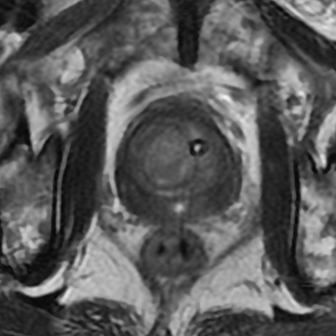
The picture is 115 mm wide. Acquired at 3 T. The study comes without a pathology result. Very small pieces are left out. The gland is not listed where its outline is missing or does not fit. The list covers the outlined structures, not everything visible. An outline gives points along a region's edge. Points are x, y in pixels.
- Axial T2-weighted MRI of the prostate.
- The prostate gland is at outline (180, 96) (197, 99) (218, 118) (245, 170) (243, 204) (209, 225) (146, 219) (116, 202) (108, 182) (114, 141) (129, 123) (150, 105).
- Position of the central gland: outline (159, 112) (191, 118) (222, 137) (228, 169) (219, 181) (164, 200) (124, 176) (125, 135).
- Periprostatic adipose tissue: outline (165, 58) (190, 71) (207, 67) (231, 69) (252, 86) (265, 128) (266, 203) (260, 223) (245, 238) (237, 238) (222, 229) (244, 205) (244, 171) (237, 149) (218, 119) (190, 97) (151, 106) (134, 119) (115, 142) (109, 165) (113, 195) (127, 213) (143, 225) (116, 236) (105, 236) (101, 229) (97, 176) (104, 134) (104, 104) (122, 70) (137, 63) (156, 63). It lies anterior to and on both sides of the gland. Anterior midline fat thickness: 12 mm.
- The lesion is in the left posterior gland, at outline (209, 188) (227, 188) (230, 210) (210, 220) (186, 218) (193, 210) (191, 195). It measures 17 x 10 mm. Relative to the tissue around it, it is mildly hypointense.